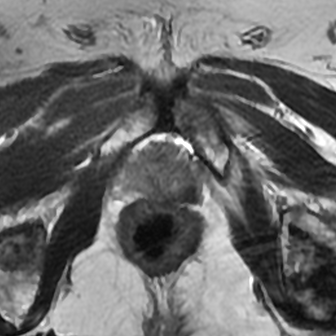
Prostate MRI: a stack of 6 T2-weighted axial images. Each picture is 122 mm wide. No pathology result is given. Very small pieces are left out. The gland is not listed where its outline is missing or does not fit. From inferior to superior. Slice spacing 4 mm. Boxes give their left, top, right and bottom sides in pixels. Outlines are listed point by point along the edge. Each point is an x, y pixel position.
Picture 1, apex. Prostate: box left=117, top=139, right=217, bottom=214. The lesion lies in the left side of the gland: box left=160, top=159, right=207, bottom=211.
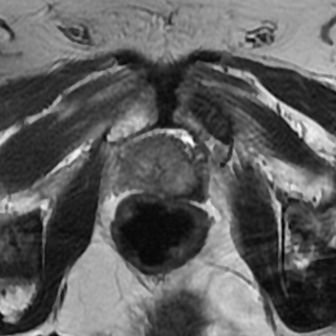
Picture 2, mid-gland. The prostate is at box left=107, top=133, right=216, bottom=211. The lesion is in the left side of the gland, at box left=154, top=156, right=208, bottom=204.
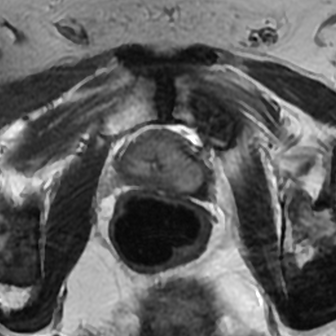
Picture 3, mid-gland. The prostate is at box left=113, top=126, right=222, bottom=209. The lesion lies in the left posterior gland: box left=165, top=151, right=214, bottom=203.
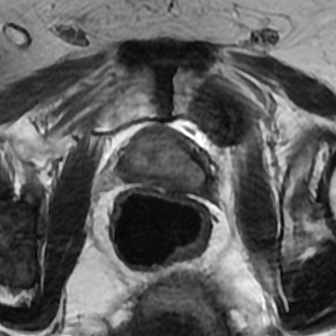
Picture 4, mid-gland. Prostate: box left=111, top=126, right=226, bottom=208. The lesion lies in the left posterior gland: box left=167, top=157, right=209, bottom=196.
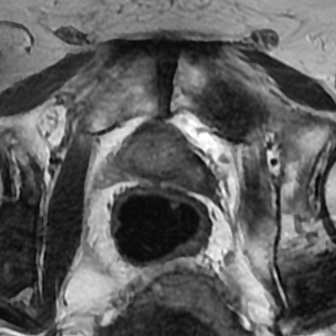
Picture 5. Position of the prostate: box left=112, top=119, right=229, bottom=207. The lesion is in the left posterior gland, at box left=167, top=152, right=221, bottom=200.
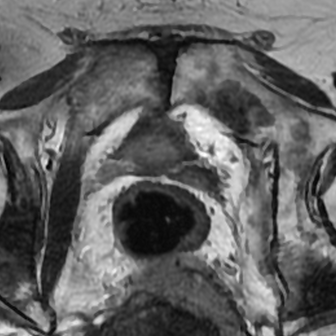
Picture 6. Position of the prostate: outline (159, 107) (173, 111) (196, 148) (222, 170) (239, 194) (234, 205) (194, 200) (155, 180) (111, 169) (123, 135). The lesion is in the left posterior gland, at box left=173, top=159, right=225, bottom=200.
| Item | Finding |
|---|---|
| Gland | 42 x 32 mm (transverse x anteroposterior) at its widest |
| Lesion | left posterior gland; pictures 1 to 6, about 5.5 mL |
| Periprostatic adipose tissue | about 9.5 mL outlined, 0.5 times the gland's volume |